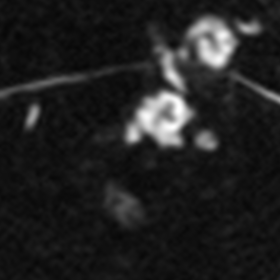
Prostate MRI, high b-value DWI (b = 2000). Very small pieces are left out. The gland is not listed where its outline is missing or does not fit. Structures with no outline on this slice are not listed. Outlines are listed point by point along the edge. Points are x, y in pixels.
Findings: The lesion is in the prostate region, left of the midline, at outline (148, 91) (175, 91) (195, 108) (195, 121) (184, 135) (148, 138) (144, 134) (138, 122) (138, 101).